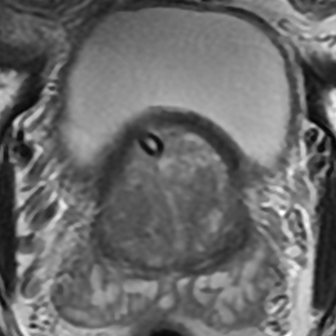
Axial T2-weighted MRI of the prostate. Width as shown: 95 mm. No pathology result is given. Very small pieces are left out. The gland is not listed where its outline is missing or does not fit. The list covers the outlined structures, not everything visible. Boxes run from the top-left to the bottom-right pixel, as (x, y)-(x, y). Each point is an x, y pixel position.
{"level": "base", "prostate": "box (91, 114)-(252, 275)", "central gland": "(169, 200)", "lesion": "right posterior central gland; (130, 213); 18 x 16 mm", "gland size": "45 x 45 mm (transverse x anteroposterior)"}